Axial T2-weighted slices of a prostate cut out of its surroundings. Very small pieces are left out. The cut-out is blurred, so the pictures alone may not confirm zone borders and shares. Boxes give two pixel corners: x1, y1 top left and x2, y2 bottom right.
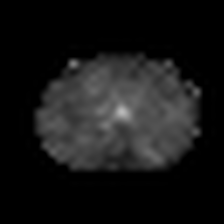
Picture 1. Central gland: box x1=62 y1=53 x2=166 y2=150.
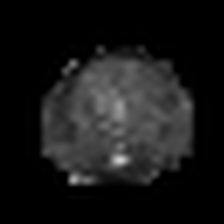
Picture 2. Central gland: box x1=69 y1=46 x2=173 y2=157.
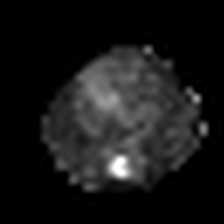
Picture 3. Central gland: box x1=69 y1=46 x2=180 y2=157.
- About 55% of the outlined gland is central gland.
- About 45% of the outlined gland is peripheral zone.